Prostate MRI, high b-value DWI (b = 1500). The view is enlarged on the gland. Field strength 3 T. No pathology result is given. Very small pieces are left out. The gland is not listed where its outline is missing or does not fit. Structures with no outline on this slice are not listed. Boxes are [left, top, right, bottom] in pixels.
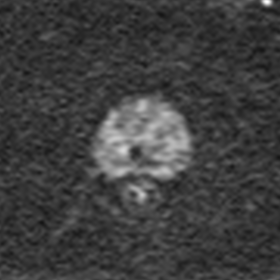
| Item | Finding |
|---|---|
| Prostate | box [85, 84, 197, 189] |
| Lesion | none outlined |